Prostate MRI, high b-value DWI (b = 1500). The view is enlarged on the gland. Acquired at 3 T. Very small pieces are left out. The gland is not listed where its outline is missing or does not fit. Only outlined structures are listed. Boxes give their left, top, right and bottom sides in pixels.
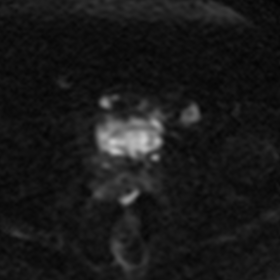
- The lesion lies in the prostate region, across the midline: box left=98, top=123, right=167, bottom=166.